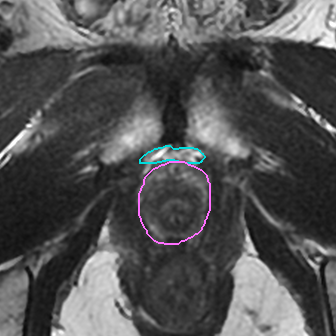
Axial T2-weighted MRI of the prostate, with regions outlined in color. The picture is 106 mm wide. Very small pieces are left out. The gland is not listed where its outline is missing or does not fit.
- The cyan line outlines the periprostatic fat.
- Magenta: the prostate gland.
The slice passes through the prostate at the apex.